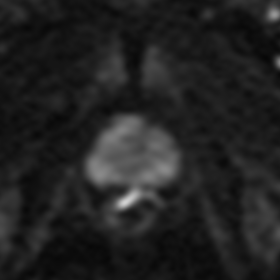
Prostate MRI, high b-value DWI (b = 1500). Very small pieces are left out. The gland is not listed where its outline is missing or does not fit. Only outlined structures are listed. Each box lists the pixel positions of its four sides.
- The prostate gland is at box left=81, top=102, right=179, bottom=192.
- No lesion is outlined on this slice.